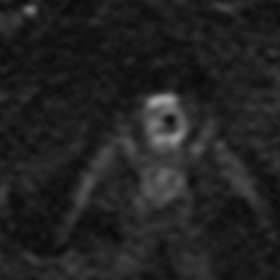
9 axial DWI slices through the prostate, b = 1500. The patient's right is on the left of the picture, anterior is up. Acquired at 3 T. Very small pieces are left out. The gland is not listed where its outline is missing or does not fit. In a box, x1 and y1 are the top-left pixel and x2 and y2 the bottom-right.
Picture 1. Prostate gland: box x1=126 y1=63 x2=199 y2=161. The lesion lies in the anterior gland on both sides of the midline: box x1=136 y1=80 x2=185 y2=115.
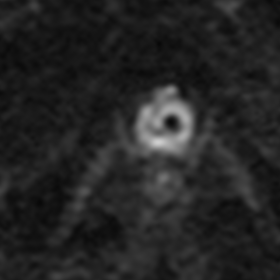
Picture 2. Prostate gland: box x1=115 y1=63 x2=203 y2=171. The lesion (gland on both sides of the midline): box x1=133 y1=77 x2=182 y2=161.
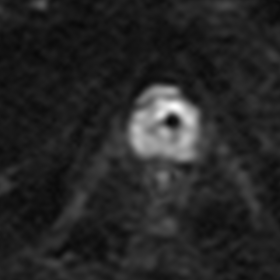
Picture 3. The prostate gland is at box x1=115 y1=56 x2=217 y2=175. The lesion (anterior gland on both sides of the midline): box x1=136 y1=77 x2=199 y2=129.
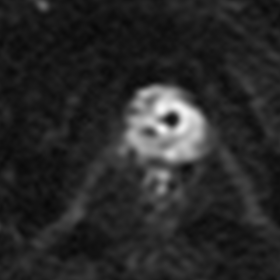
Picture 4. Position of the prostate gland: box x1=94 y1=59 x2=220 y2=178. The lesion lies in the right side of the gland, crossing the midline: box x1=108 y1=80 x2=178 y2=168.
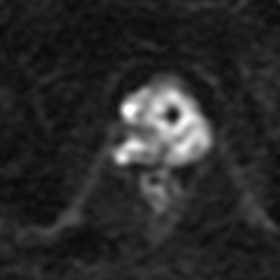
Picture 5. Position of the prostate gland: box x1=94 y1=59 x2=224 y2=189. The lesion (right side of the gland): box x1=105 y1=77 x2=168 y2=178.
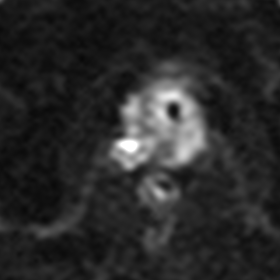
Picture 6. Prostate gland: box x1=87 y1=56 x2=220 y2=192. The lesion lies in the right side of the gland: box x1=101 y1=84 x2=175 y2=182.
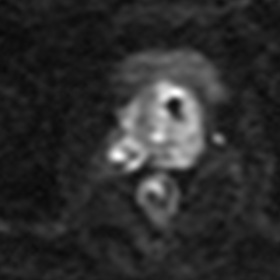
Picture 7. Prostate gland: box x1=87 y1=66 x2=220 y2=192. The lesion is in the right posterior gland, at box x1=101 y1=115 x2=157 y2=178.
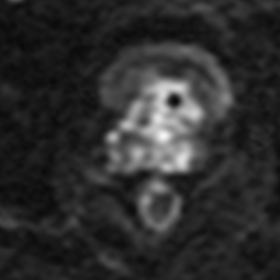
Picture 8. Position of the prostate gland: box x1=84 y1=63 x2=220 y2=192. The lesion (gland on both sides of the midline): box x1=98 y1=84 x2=199 y2=178.
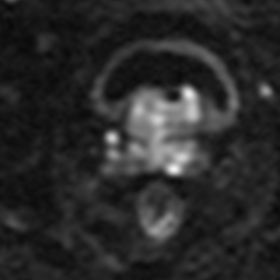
Picture 9. The prostate gland is at box x1=91 y1=77 x2=210 y2=182. The lesion (gland on both sides of the midline, in 2 parts on this slice): box x1=91 y1=126 x2=206 y2=182; box x1=168 y1=77 x2=210 y2=130.
The lesion: right side of the gland, crossing the midline, outlined on pictures 1 to 9.